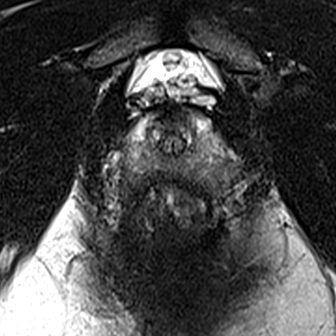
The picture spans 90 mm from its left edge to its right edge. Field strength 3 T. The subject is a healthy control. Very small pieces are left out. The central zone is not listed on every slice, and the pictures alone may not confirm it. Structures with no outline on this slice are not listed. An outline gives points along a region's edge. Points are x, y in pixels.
Prostate MRI, axial T2-weighted image. The peripheral zone is at outline (146, 114) (155, 118) (150, 142) (157, 153) (165, 155) (189, 153) (193, 142) (193, 114) (205, 114) (221, 137) (226, 155) (224, 168) (202, 185) (176, 177) (134, 183) (126, 170) (126, 151) (133, 131). The anterior fibromuscular stroma (AFMS) is at outline (163, 104) (184, 106) (190, 113) (183, 116) (161, 116) (153, 110).